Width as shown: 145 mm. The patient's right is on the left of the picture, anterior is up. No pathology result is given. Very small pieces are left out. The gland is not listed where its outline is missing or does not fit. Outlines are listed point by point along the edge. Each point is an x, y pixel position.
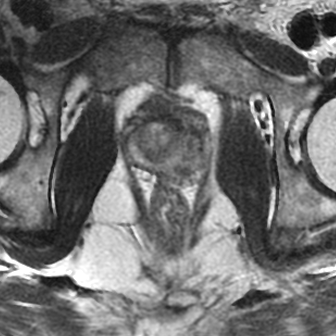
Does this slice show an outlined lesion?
Yes, one.
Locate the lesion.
Outline 150,95 164,97 174,104 205,110 211,116 214,125 213,156 208,168 198,178 182,181 175,179 171,173 182,154 181,129 178,124 171,121 154,121 140,127 130,126 137,109.
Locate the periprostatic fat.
Outline 143,71 164,80 170,85 181,81 203,81 217,89 224,101 224,122 222,128 219,127 218,114 201,101 178,97 152,88 134,99 121,120 121,128 117,133 113,133 112,119 115,96 127,81.
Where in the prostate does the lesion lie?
In the left side of the gland, crossing the midline.
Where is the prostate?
Outline 147,92 164,92 216,112 218,159 206,180 174,187 127,156 120,130 131,107.
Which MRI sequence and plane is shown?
Prostate MRI, axial T2-weighted image.